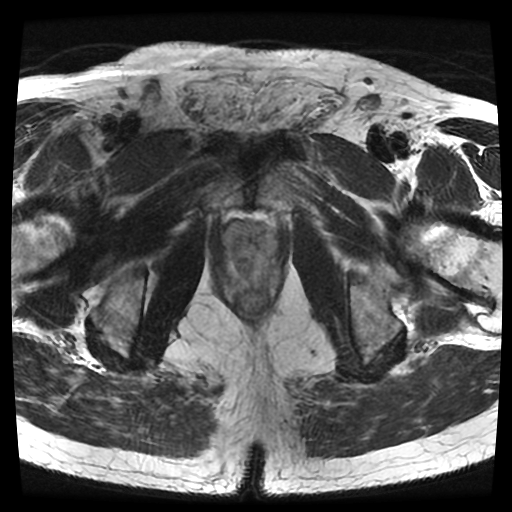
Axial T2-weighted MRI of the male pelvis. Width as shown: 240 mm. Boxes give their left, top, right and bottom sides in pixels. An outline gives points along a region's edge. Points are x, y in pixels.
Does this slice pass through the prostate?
Yes.
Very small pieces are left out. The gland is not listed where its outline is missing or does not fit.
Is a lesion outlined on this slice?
Yes, two separate areas.
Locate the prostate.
Outline (232, 214) (265, 217) (286, 232) (284, 274) (276, 288) (240, 294) (219, 281) (215, 236) (221, 223).
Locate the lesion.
Outline (239, 217) (252, 227) (253, 244) (246, 253) (230, 255) (221, 239) (229, 223); outline (264, 228) (276, 231) (279, 236) (279, 250) (272, 259) (263, 258) (256, 250) (256, 236).
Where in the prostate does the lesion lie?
In the anterior gland on both sides of the midline, in 2 parts on this slice.
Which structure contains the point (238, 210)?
The periprostatic adipose tissue.
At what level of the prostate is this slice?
Apex.